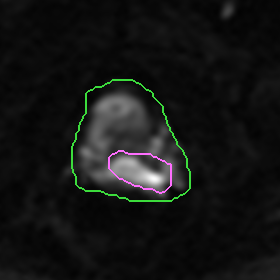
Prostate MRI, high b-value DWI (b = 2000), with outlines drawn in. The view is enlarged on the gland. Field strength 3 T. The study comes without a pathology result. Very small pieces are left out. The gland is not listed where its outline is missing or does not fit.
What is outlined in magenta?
A lesion in the prostate region, mostly left of the midline.
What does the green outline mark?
The prostate gland.
Relative to the tissue around it, the lesion is markedly hyperintense.